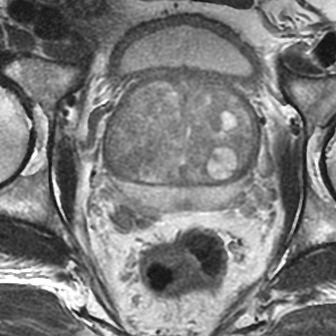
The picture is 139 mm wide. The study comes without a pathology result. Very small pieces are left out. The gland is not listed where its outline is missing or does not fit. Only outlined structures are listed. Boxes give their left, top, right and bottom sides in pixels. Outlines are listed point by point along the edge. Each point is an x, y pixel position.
T2-weighted prostate MRI, transverse slice. The prostate gland is at box left=94, top=68, right=267, bottom=217. Position of the central gland: box left=100, top=75, right=260, bottom=188. Periprostatic adipose tissue, in 2 parts: outline (97, 73) (112, 77) (113, 89) (93, 129) (94, 164) (100, 178) (114, 196) (117, 213) (117, 223) (111, 234) (108, 257) (103, 269) (84, 238) (77, 198) (78, 136) (84, 115) (86, 88); outline (271, 68) (276, 69) (289, 117) (289, 139) (285, 148) (279, 192) (283, 226) (275, 226) (266, 219) (248, 214) (248, 209) (259, 197) (270, 169) (269, 132) (264, 111) (256, 97) (256, 81). It is outlined on both sides of the prostate. Fat-to-gland area ratio on this slice: about 0.3. No lesion is outlined on this slice. The central gland makes up about 70% of the gland's cross-section.